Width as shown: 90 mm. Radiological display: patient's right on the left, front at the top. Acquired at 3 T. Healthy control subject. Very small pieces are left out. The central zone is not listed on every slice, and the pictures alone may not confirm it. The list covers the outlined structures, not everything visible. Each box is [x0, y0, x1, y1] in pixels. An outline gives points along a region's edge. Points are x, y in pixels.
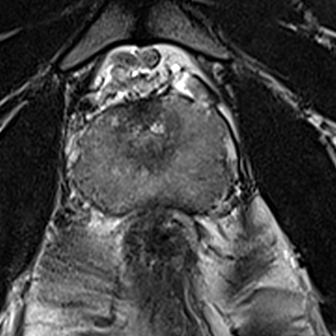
Prostate MRI, axial T2-weighted image. Position of the peripheral zone: outline 169,95 209,110 225,138 229,181 212,211 196,211 162,183 140,195 126,213 110,213 88,200 74,175 78,146 87,128 107,112 117,113 117,152 139,172 164,172 173,165 180,119 166,105. Position of the transition zone (TZ): box [115, 114, 179, 172]. The anterior fibromuscular stroma (AFMS) is at box [115, 101, 160, 116]. The gland measures 41 mm transverse by 31 mm anteroposterior on this slice.